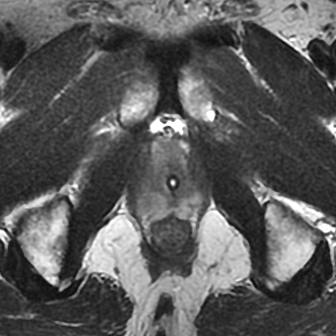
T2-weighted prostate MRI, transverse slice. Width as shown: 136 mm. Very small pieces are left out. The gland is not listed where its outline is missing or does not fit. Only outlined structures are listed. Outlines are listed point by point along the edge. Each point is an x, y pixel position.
- This slice is at the apex.
- The prostate is at outline 168,132 190,138 195,162 212,191 211,207 200,221 172,217 146,228 130,213 125,177 138,167 149,141.
- Position of the periprostatic adipose tissue: outline 163,110 184,113 189,121 191,134 183,136 176,135 174,132 150,134 148,124. It is outlined anterior to the prostate.
- The lesion (right anterior gland, crossing the midline): outline 165,137 181,139 185,156 180,159 179,169 165,173 161,191 148,192 145,185 129,186 129,178 142,167 149,148. It measures 28 x 15 mm. It takes up about 30% of the gland's cross-section.
- On this slice the prostate is 35 mm wide and 38 mm front to back.